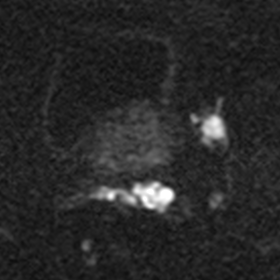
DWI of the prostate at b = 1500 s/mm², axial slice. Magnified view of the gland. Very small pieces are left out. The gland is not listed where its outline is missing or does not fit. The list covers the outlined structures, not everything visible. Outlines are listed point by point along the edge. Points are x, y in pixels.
- Position of the prostate: outline 136,103 159,109 175,123 178,148 167,172 178,184 176,205 163,217 85,213 78,210 74,206 76,191 81,186 105,179 103,172 97,172 86,162 86,143 95,123.
- The lesion is in the prostate region, across the midline, at outline 144,172 167,174 175,178 178,184 176,205 163,217 85,213 74,206 74,195 81,186 95,182 123,182. It occupies about 40% of the gland on this slice. It is markedly hyperintense to the adjacent prostate tissue.